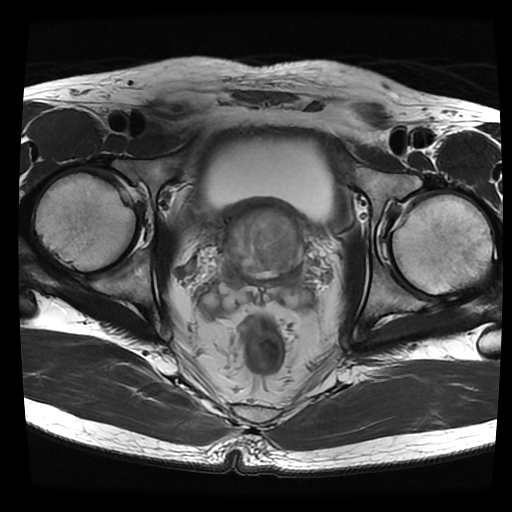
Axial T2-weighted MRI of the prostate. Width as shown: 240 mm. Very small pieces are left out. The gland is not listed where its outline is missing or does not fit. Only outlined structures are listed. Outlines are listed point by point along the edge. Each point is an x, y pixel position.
This slice is at the base. The prostate gland is at outline 268,199 286,204 302,222 305,259 281,281 248,280 224,261 224,230 242,207. Position of the central gland: outline 268,199 286,204 302,222 305,259 281,281 248,280 224,261 224,230 242,207. No lesion is outlined on this slice. On this slice the prostate is 38 mm wide and 38 mm front to back.